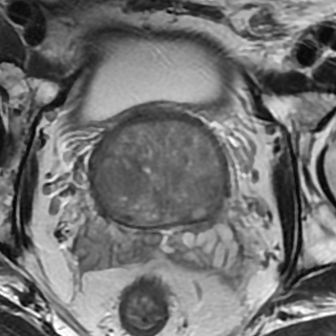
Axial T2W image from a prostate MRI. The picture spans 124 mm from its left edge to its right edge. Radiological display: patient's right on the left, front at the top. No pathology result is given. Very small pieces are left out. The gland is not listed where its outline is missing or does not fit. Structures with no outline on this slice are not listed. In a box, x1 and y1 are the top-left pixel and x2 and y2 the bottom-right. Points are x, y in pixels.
Findings: The slice passes through the prostate at the base. Position of the prostate: box x1=90 y1=106 x2=226 y2=231. The lesion is in the right side of the gland, at (123, 177). It measures 19 x 16 mm.